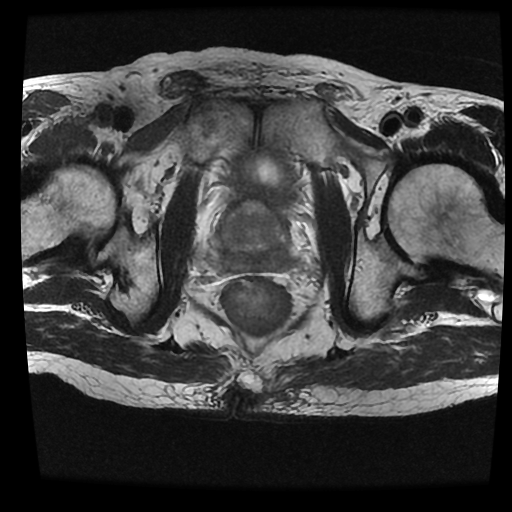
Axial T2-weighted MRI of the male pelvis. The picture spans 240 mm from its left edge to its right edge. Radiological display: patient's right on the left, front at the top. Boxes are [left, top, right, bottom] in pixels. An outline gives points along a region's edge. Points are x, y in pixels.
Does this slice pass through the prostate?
Yes.
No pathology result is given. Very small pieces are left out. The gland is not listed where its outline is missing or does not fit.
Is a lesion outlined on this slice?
Yes, one.
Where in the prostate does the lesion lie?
In the anterior central gland on both sides of the midline.
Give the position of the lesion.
Box [232, 211, 273, 230].
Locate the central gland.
Box [219, 200, 283, 259].
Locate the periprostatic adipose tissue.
Outline 221,183 232,184 234,193 210,239 215,276 198,275 191,272 191,240 195,214 210,191; outline 306,183 313,187 314,234 323,274 322,281 312,278 304,270 297,239 282,209.
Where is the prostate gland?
Box [212, 193, 299, 276].
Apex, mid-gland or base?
Base.